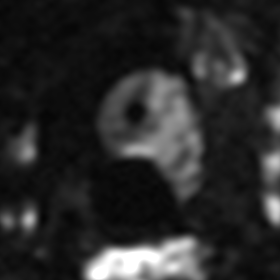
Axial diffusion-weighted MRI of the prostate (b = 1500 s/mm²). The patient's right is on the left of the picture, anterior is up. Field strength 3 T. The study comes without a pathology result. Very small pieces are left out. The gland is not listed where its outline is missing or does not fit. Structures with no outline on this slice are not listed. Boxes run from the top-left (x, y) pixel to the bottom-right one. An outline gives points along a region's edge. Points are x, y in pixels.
{"prostate": "box (95, 70) to (209, 205)", "lesion": "left side of the gland, crossing the midline; outline 160,79 175,84 187,96 200,143 196,167 183,184 176,184 156,160 131,155 125,149 130,139 143,138 154,127 147,97 151,84; about 40% of the gland's cross-section; markedly hyperintense to the adjacent tissue"}